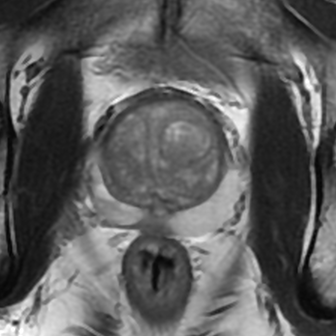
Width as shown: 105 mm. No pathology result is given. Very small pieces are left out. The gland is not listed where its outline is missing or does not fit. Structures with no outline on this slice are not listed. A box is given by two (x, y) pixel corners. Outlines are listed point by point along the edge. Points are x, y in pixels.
T2-weighted prostate MRI, transverse slice. The slice passes through the prostate at the mid-gland. The prostate gland is at box (78, 87)-(245, 239). Position of the central gland: box (98, 102)-(220, 215). The periprostatic adipose tissue is at outline (89, 51) (150, 52) (194, 63) (214, 58) (240, 61) (254, 75) (247, 94) (253, 142) (248, 143) (242, 122) (227, 106) (178, 87) (151, 87) (121, 96) (84, 130) (74, 132) (75, 83). It is outlined anterior to the prostate. The lesion lies in the right posterior central gland: outline (115, 155) (120, 157) (127, 172) (152, 197) (152, 204) (128, 204) (111, 191) (110, 174). Size on this slice: 19 x 9 mm.